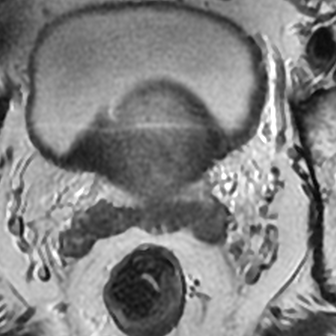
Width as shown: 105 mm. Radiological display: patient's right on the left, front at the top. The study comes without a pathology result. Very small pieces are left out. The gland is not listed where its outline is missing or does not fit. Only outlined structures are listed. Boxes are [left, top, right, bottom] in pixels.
Prostate MRI, axial T2-weighted image. The slice passes through the prostate at the base. Prostate gland: box [96, 88, 214, 204]. This slice has no outlined lesion.